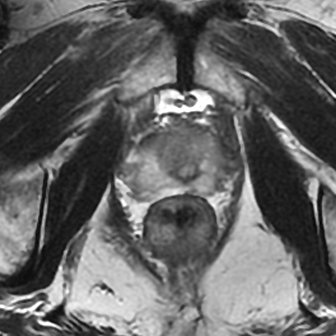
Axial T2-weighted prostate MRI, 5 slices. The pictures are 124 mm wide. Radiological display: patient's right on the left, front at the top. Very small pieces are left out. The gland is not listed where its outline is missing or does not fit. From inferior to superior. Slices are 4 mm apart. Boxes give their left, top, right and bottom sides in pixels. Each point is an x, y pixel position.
Picture 1, apex. Position of the central gland: (181, 157). The lesion lies in the right anterior gland: (150, 138).
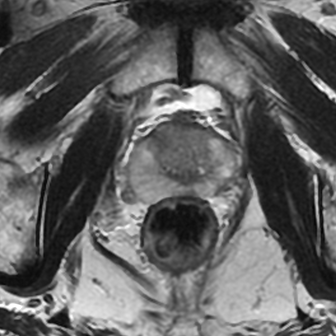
Picture 2, mid-gland. Position of the central gland: (175, 157). The lesion lies in the anterior gland on both sides of the midline: (195, 136).
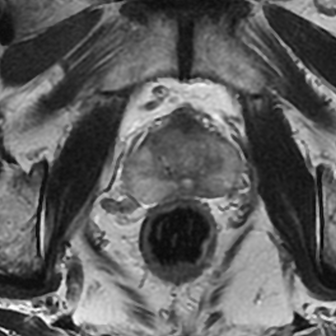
Picture 3, mid-gland. The central gland is at (198, 155). The lesion is in the anterior gland on both sides of the midline, at (180, 123).
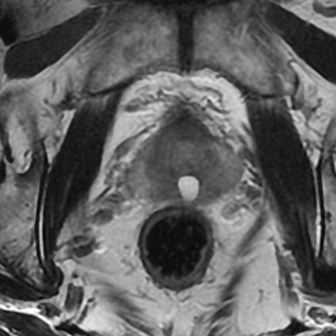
Picture 4, mid-gland. The central gland is at (186, 146). The lesion (midline anterior central gland): (181, 130).
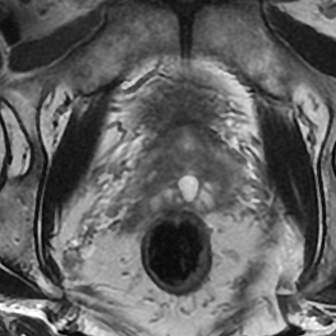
Picture 5. The prostate gland is at box left=122, top=122, right=252, bottom=228.
Summary: Largest cross-section: about 48 x 39 mm (transverse x anteroposterior). The lesion is in the anterior gland on both sides of the midline, apex to mid-gland, on pictures 1 to 4, about 1.4 mL; hypointense to the adjacent tissue on picture 3. The outlined periprostatic adipose tissue has a volume of about 17 mL, 0.8 times that of the gland.